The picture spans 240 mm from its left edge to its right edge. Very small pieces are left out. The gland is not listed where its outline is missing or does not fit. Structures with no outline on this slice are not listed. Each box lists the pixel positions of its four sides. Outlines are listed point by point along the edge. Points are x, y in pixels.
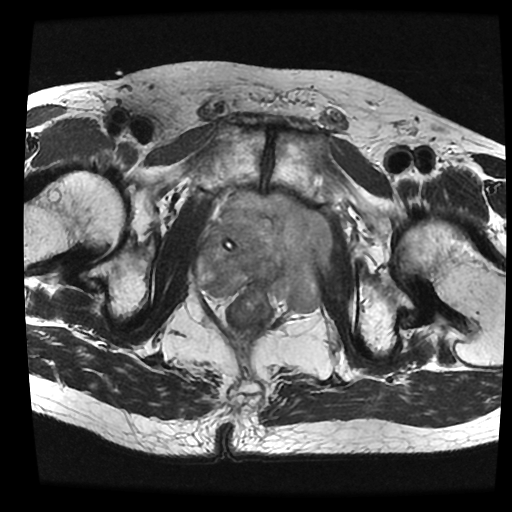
{"study": "Prostate MRI, axial T2-weighted image", "level": "mid-gland", "prostate": "box left=193, top=188, right=338, bottom=319", "lesion": "left side of the gland, crossing the midline; outline (236, 191) (289, 195) (306, 204) (328, 225) (334, 253) (328, 266) (317, 275) (319, 301) (311, 312) (292, 314) (288, 311) (286, 289) (280, 280) (264, 283) (248, 277) (250, 266) (260, 259) (270, 257) (278, 264) (284, 251) (280, 242) (261, 225) (226, 225) (222, 222) (222, 208); 66 x 44 mm; about 55% of the gland's cross-section"}